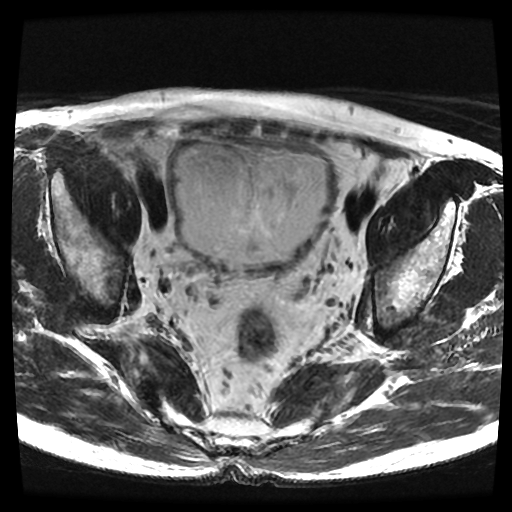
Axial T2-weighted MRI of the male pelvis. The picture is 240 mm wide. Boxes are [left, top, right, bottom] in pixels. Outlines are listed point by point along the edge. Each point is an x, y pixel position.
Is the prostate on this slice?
The prostate is not on this slice. The slice is superior to the prostate base.